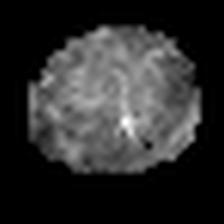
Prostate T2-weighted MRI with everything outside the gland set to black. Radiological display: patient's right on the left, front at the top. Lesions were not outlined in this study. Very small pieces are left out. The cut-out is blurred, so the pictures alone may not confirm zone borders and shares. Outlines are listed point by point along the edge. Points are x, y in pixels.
Picture 1. The peripheral zone is at outline (34, 81) (46, 83) (54, 121) (75, 142) (93, 143) (104, 155) (136, 154) (172, 136) (195, 102) (198, 90) (201, 119) (193, 142) (174, 160) (143, 173) (75, 173) (63, 162) (49, 160) (29, 140) (29, 84).
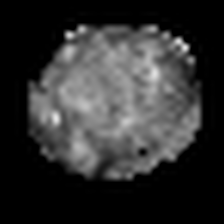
Picture 2. Position of the peripheral zone: outline (44, 71) (47, 105) (53, 115) (54, 127) (63, 136) (83, 144) (93, 154) (144, 153) (154, 143) (162, 141) (175, 128) (177, 121) (188, 114) (189, 102) (195, 96) (198, 84) (200, 128) (193, 142) (176, 159) (161, 162) (149, 173) (136, 174) (131, 179) (87, 179) (81, 174) (69, 173) (57, 162) (49, 160) (29, 133) (29, 84) (38, 80).
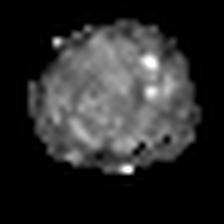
Picture 3. Peripheral zone: outline (35, 81) (41, 83) (41, 94) (54, 127) (75, 142) (88, 143) (99, 154) (132, 155) (148, 143) (167, 142) (188, 114) (191, 83) (194, 101) (200, 108) (201, 119) (195, 128) (193, 142) (174, 160) (157, 161) (130, 173) (105, 173) (96, 167) (76, 167) (69, 162) (55, 160) (35, 133) (34, 121) (29, 115) (29, 84).
About 75% of the outlined gland is central gland.